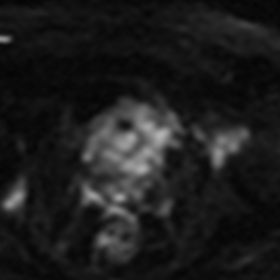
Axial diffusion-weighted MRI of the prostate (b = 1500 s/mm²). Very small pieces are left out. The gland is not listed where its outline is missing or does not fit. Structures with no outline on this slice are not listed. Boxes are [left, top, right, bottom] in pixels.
{"prostate gland": "box [70, 88, 192, 201]", "lesion": "left side of the gland; box [113, 98, 180, 180]; about 30% of the gland's cross-section; markedly hyperintense to the adjacent tissue"}